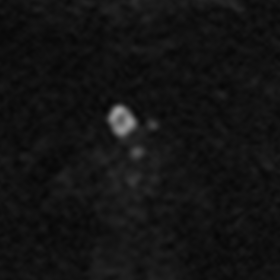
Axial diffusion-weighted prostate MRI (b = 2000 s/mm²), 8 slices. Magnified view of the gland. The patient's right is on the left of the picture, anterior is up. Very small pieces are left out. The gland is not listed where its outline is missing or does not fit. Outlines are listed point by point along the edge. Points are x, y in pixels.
Picture 1. The lesion is in the prostate region, right of the midline, at outline 107,94 124,94 141,108 144,124 134,144 112,145 100,134 99,105.
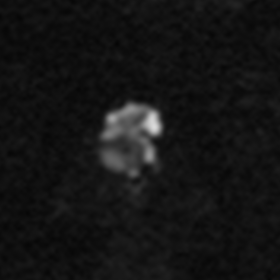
Picture 2. The prostate is at outline 133,97 165,100 179,123 166,163 150,179 127,186 111,183 100,173 90,156 90,136 103,110. The lesion (left anterior gland): outline 145,110 159,110 163,117 163,131 159,138 145,138 141,134 141,114.
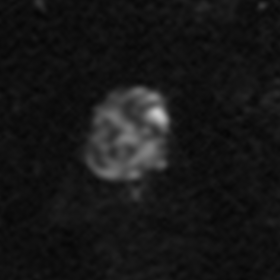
Picture 3. Prostate: outline 105,83 159,86 180,108 180,140 166,169 152,184 113,187 76,165 76,131 84,110. The lesion lies in the left anterior gland: outline 148,103 156,103 169,108 168,135 152,132 150,127 141,118 141,111 144,105.
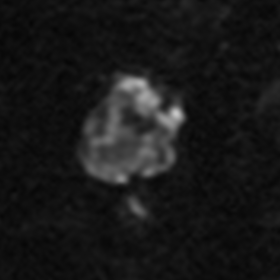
Picture 4. Position of the prostate: outline 110,62 143,62 175,75 198,101 201,125 195,140 172,173 149,186 113,186 77,149 77,112. The lesion (anterior gland on both sides of the midline, in 2 parts on this slice): outline 113,75 143,75 156,88 147,112 140,116 129,113 124,95 112,85; outline 161,107 187,113 189,117 188,125 183,129 168,129 158,125 157,111.
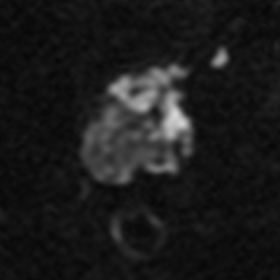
Picture 5. Position of the prostate: outline 123,56 156,56 185,72 198,85 207,107 208,135 204,154 191,173 171,183 146,183 134,192 110,196 88,189 71,172 71,133 81,110 96,95 97,72. The lesion lies in the left side of the gland, crossing the midline: outline 132,69 159,75 168,87 182,86 179,95 192,119 192,139 181,157 174,157 154,134 152,107 115,110 109,105 106,79.
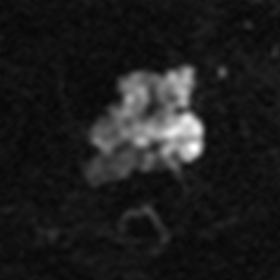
Picture 6. The lesion lies in the prostate region, left of the midline: outline 170,110 200,110 207,117 211,131 211,156 207,160 199,164 184,164 176,156 175,149 154,131 154,126.
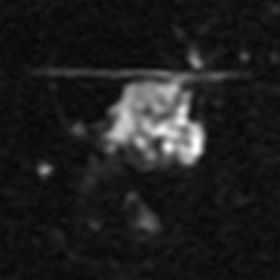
Picture 7. The lesion lies in the prostate region, left of the midline: outline 180,91 185,91 204,114 211,128 211,140 194,160 172,164 169,159 172,144 169,134 148,125 144,111 148,107 168,109.
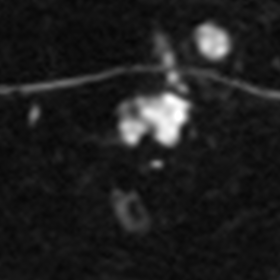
Picture 8. The lesion is in the prostate region, mostly left of the midline, at outline 161,87 181,91 192,106 182,140 171,148 149,138 145,148 119,147 119,123 139,122 141,101.
The gland's cross-section is largest on picture 5. The lesion is in the prostate region, mostly left of the midline, on pictures 1 to 8, largest on picture 5; markedly hyperintense to the adjacent tissue on picture 5.